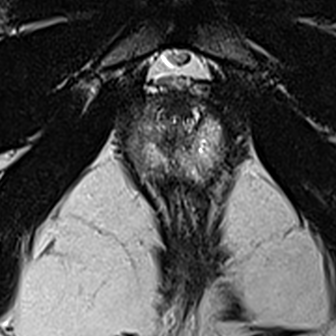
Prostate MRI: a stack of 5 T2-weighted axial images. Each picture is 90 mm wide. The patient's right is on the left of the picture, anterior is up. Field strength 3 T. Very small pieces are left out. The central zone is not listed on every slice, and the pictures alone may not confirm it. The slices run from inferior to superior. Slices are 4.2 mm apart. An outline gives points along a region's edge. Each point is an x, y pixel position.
Picture 1. Anterior fibromuscular stroma (AFMS): outline 164,98 184,98 193,103 194,108 168,109 161,103.
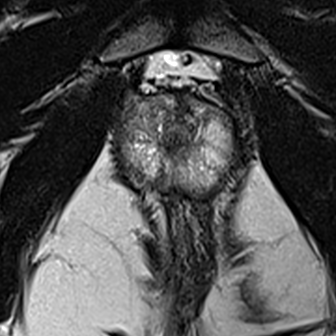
Picture 2. Position of the anterior fibromuscular stroma (AFMS): outline 172,96 184,96 190,103 190,112 176,113 168,109 166,102.
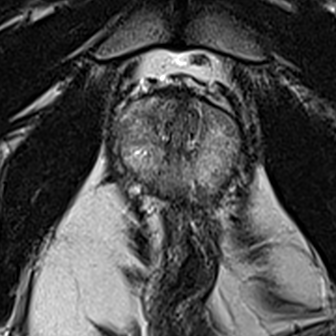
Picture 3. Anterior fibromuscular stroma (AFMS): outline 169,92 191,92 200,102 177,103 161,95.
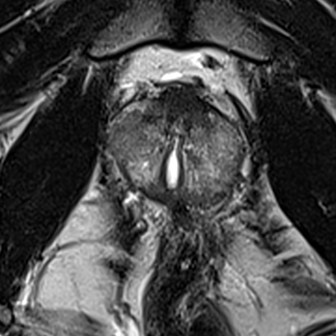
Picture 4. Anterior fibromuscular stroma (AFMS): outline 183,97 203,97 212,110 175,114 158,102.
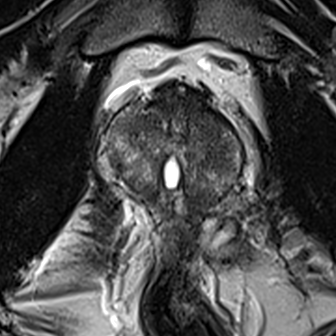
Picture 5. Position of the anterior fibromuscular stroma (AFMS): outline 166,87 183,87 199,96 203,103 187,106 152,94.
Largest cross-section on picture 5: 37 x 34 mm (transverse x anteroposterior). The transition zone accounts for about 25% of the outlined gland volume. The peripheral zone accounts for about 60% of the outlined gland volume.